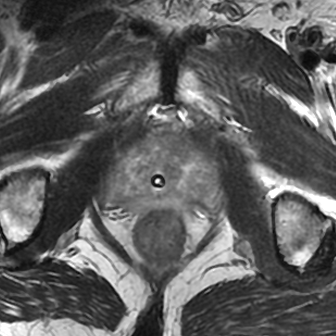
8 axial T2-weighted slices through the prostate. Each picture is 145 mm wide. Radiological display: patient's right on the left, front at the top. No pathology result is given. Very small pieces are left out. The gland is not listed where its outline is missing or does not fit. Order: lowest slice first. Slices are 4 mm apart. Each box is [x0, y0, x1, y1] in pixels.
Picture 1, apex. Prostate gland: box [103, 132, 223, 214].
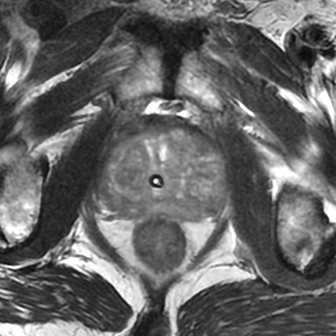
Picture 2, apex. Position of the prostate gland: box [97, 112, 229, 221].
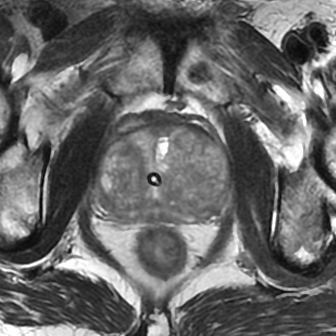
Picture 3, mid-gland. Prostate gland: box [84, 109, 237, 225].
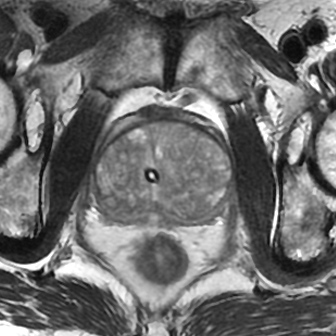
Picture 4, mid-gland. The prostate gland is at box [82, 104, 238, 231].
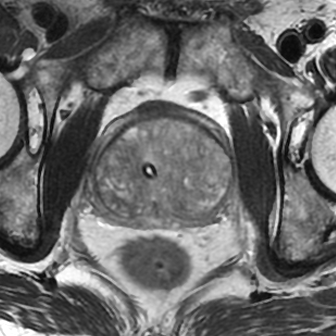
Picture 5, mid-gland. Position of the prostate gland: box [81, 99, 239, 232].
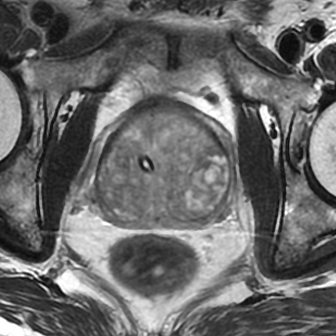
Picture 6, mid-gland. Prostate gland: box [84, 95, 239, 233].
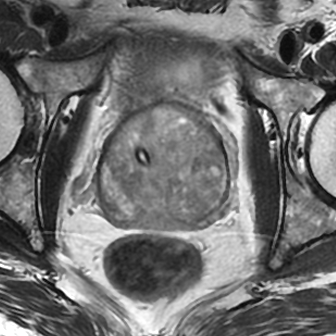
Picture 7. The prostate gland is at box [90, 96, 240, 232].
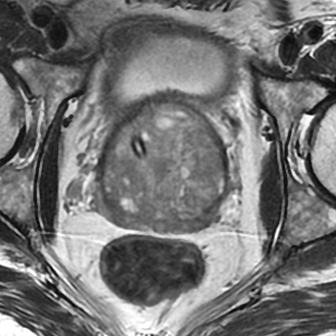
Picture 8. Prostate gland: box [87, 97, 238, 233].
- At its widest the gland measures about 67 mm transverse by 60 mm anteroposterior.
- No slice has an outlined lesion.
- The outlined periprostatic adipose tissue has a volume of about 26 mL, 0.3 times that of the gland.